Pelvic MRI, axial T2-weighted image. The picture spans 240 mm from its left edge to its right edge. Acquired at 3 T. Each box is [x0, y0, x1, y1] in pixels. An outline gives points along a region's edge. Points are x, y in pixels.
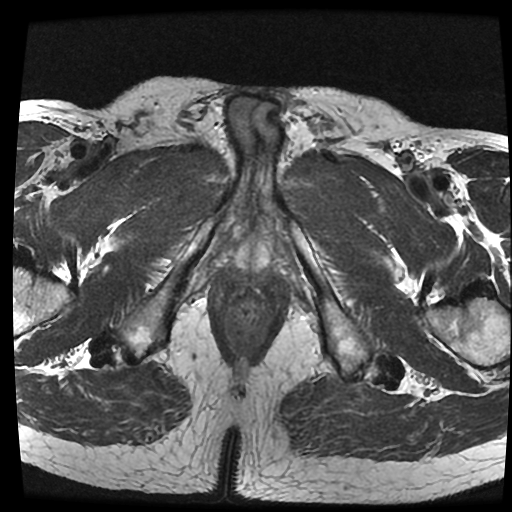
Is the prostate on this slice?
This slice does not pass through the prostate. The slice is inferior to the prostate apex.